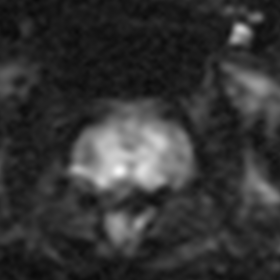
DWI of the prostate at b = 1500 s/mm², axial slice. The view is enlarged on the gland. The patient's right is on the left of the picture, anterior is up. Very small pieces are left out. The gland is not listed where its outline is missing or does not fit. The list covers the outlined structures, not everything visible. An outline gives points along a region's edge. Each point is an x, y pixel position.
{"prostate gland": "outline 127,94 156,94 174,101 198,136 198,180 168,203 101,204 73,188 64,177 67,139 82,114", "lesion": "none outlined"}